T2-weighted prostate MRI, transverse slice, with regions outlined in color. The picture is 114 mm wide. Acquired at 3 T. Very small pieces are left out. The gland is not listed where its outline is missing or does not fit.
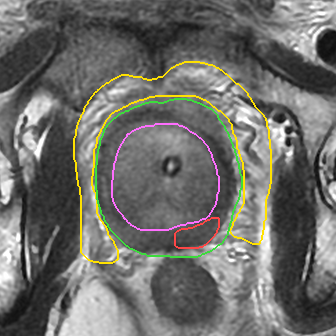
Outlines: Outlined in magenta: the central gland. Outlined in yellow: the periprostatic adipose tissue. Green: the prostate gland. The red line outlines a lesion in the left posterior gland.
On this slice the prostate is 49 mm wide and 53 mm front to back.